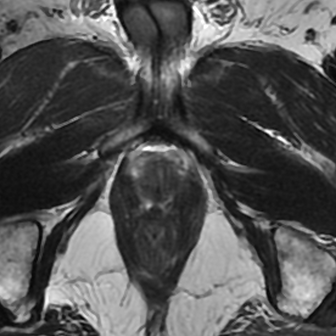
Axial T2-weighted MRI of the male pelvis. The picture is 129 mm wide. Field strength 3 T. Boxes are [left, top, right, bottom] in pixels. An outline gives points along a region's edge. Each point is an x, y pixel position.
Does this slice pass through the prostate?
No. The slice is inferior to the prostate apex.